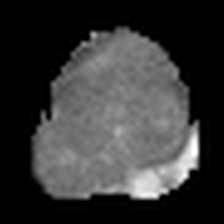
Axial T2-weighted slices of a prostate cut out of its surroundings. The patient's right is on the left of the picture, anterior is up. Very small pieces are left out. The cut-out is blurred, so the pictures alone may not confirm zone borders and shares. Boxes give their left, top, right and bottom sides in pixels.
Picture 1. Central gland: box left=51, top=27, right=189, bottom=170.
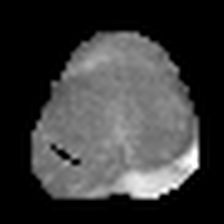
Picture 2. Position of the central gland: box left=43, top=32, right=199, bottom=170.
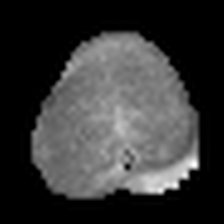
Picture 3. Central gland: box left=41, top=32, right=199, bottom=169.
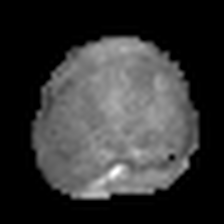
Picture 4. Central gland: box left=41, top=37, right=199, bottom=165.
Summary: The central gland accounts for about 75% of the outlined gland volume.